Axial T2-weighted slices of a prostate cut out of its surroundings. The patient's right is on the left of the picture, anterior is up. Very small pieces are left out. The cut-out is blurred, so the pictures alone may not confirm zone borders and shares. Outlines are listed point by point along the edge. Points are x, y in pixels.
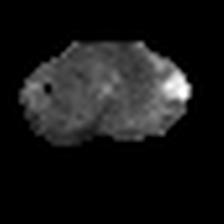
Picture 1. Central gland: outline 74,42 132,42 155,66 154,98 125,120 73,119 51,102 46,75.
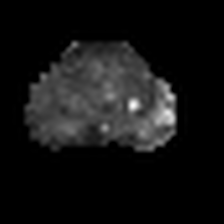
Picture 2. The central gland is at outline 74,41 127,41 155,74 155,98 121,126 52,105 45,75.
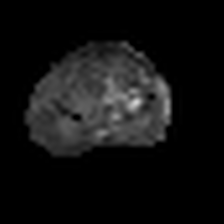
Picture 3. The central gland is at outline 89,42 127,42 149,59 155,90 133,119 86,120 51,102 51,65.
The central gland accounts for about 55% of the outlined gland volume.